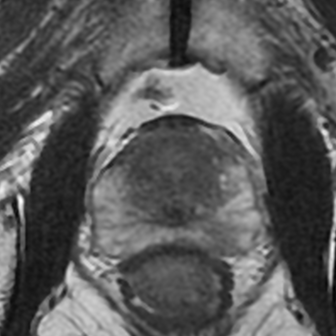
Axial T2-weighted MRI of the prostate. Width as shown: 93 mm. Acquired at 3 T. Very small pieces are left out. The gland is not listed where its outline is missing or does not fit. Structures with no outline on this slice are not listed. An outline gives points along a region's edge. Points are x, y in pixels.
The slice passes through the prostate at the mid-gland. Prostate gland: outline 158,113 212,118 256,158 263,215 249,247 136,259 99,243 84,209 88,174 109,141. Central gland: outline 171,119 196,121 221,140 233,187 207,227 148,234 113,210 106,171 133,136. Periprostatic adipose tissue: outline 189,62 227,67 246,81 258,108 258,143 214,116 173,111 128,130 95,155 81,154 92,121 123,82 150,65 159,71. It lies anterior to the gland. In the midline the fat in front of the gland is 13 mm thick. The lesion is in the anterior central gland on both sides of the midline, at outline 163,127 191,127 206,134 215,148 213,170 173,189 148,189 124,177 119,158. It measures 26 x 17 mm. It is mildly hypointense to the adjacent prostate tissue. On this slice the prostate is 48 mm wide and 39 mm front to back.